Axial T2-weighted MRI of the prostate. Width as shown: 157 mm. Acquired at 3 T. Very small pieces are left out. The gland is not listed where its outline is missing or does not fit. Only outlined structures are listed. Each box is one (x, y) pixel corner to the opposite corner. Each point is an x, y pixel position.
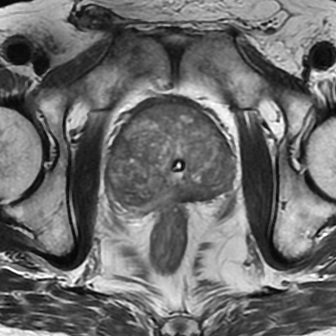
- This slice is at the mid-gland.
- Prostate gland: box (103, 97) to (242, 216).
- The periprostatic fat is at (149, 86). It is outlined anterior to and on both sides of the prostate.
- Lesion 1 lies in the anterior gland on both sides of the midline: (164, 115). Size on this slice: 33 x 15 mm. It is mildly hypointense to the adjacent prostate tissue.
- Lesion 2 lies in the left posterior gland: (193, 193). Size on this slice: 17 x 10 mm. Relative to the tissue around it, it is hypointense.
- Lesion 3 (right anterior gland): (120, 147). It measures 13 x 9 mm. It is hypointense to the adjacent prostate tissue.
- The gland measures 65 mm transverse by 56 mm anteroposterior on this slice.